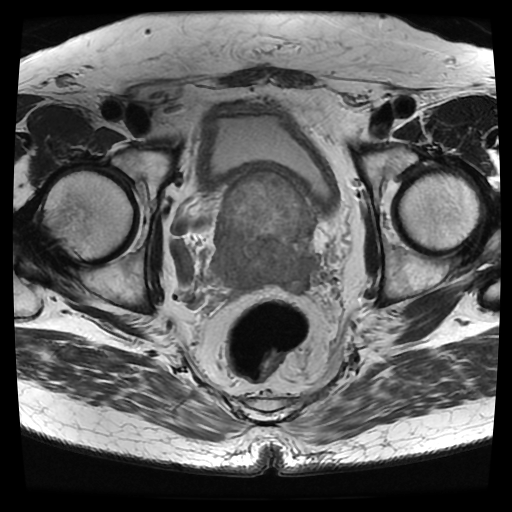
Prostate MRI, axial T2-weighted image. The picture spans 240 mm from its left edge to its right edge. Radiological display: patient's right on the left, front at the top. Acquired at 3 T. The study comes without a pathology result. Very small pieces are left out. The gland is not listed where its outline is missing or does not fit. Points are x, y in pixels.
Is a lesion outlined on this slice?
Yes, one.
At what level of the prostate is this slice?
Base.
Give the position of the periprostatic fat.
(198, 219); (331, 230).
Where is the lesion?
(241, 260).
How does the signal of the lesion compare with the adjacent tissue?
Mildly hypointense.
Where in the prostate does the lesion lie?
In the prostate region, across the midline.
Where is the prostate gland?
(263, 221).